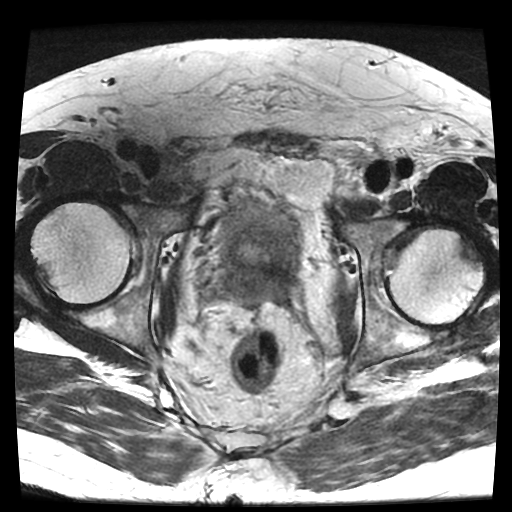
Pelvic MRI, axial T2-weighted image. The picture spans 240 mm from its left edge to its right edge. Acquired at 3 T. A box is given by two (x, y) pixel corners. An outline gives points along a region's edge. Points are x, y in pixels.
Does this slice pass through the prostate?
Yes.
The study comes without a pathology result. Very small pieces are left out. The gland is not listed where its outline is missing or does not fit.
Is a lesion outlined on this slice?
Yes, one.
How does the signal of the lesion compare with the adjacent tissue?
Mildly hypointense.
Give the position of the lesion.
Outline (254, 223) (267, 224) (301, 249) (301, 267) (289, 285) (293, 297) (288, 303) (242, 307) (226, 293) (225, 279) (232, 268) (251, 263) (264, 270) (270, 264) (266, 248) (249, 234).
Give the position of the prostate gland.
Outline (263, 213) (287, 218) (307, 242) (300, 302) (255, 313) (229, 310) (211, 293) (217, 255) (235, 232).
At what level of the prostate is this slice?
Mid-gland.
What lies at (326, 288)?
The periprostatic fat.
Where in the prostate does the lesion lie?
In the gland on both sides of the midline.